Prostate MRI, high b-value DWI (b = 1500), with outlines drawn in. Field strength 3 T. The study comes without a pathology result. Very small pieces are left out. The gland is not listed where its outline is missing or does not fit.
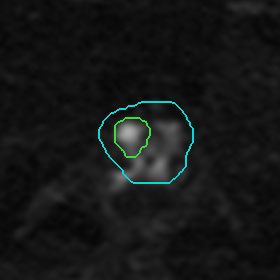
The cyan line outlines the prostate gland. Outlined in green: a lesion in the right side of the gland.
Relative to the tissue around it, the lesion is markedly hyperintense.